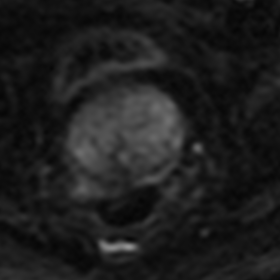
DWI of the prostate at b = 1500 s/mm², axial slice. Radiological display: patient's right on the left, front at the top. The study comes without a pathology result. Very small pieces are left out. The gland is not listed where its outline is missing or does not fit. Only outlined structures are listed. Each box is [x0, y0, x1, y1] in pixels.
The prostate gland is at box [59, 70, 193, 207]. This slice has no outlined lesion.